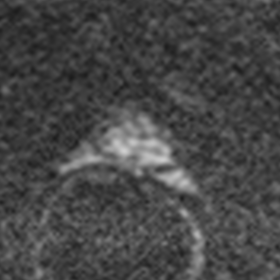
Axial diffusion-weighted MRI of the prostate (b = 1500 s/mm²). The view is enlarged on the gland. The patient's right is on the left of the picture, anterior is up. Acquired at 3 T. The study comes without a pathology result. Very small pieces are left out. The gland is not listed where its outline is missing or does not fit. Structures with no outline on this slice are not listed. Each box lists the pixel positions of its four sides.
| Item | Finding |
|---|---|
| Prostate | box left=85, top=92, right=190, bottom=185 |
| Lesion | prostate region, mostly left of the midline; box left=120, top=134, right=174, bottom=169; markedly hyperintense to the adjacent tissue |